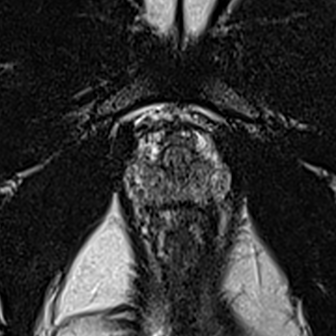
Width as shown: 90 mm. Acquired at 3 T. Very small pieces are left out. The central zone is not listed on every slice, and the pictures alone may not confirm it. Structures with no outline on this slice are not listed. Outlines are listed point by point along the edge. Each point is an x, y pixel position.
{"study": "Prostate MRI, axial T2-weighted image", "peripheral zone (PZ)": "outline 150,131 161,134 157,142 157,171 168,180 185,178 204,164 200,155 199,135 217,149 226,165 228,183 214,204 199,206 195,202 166,202 139,206 135,202 127,190 131,161 138,145", "transition zone (TZ)": "outline 175,130 192,130 203,156 201,168 180,181 156,168 158,145", "anterior fibromuscular stroma (AFMS)": "outline 172,124 192,124 200,126 202,130 178,129 164,137 163,131 165,127", "gland size": "27 x 22 mm (transverse x anteroposterior)", "transition zone share": "about 30% of the gland's area", "peripheral zone signal": "hyperintense to the transition zone"}